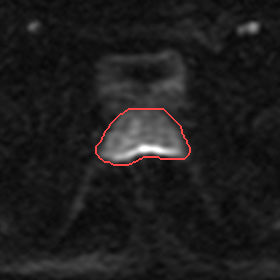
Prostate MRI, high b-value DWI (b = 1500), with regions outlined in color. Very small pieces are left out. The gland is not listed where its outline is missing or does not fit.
Red: the prostate.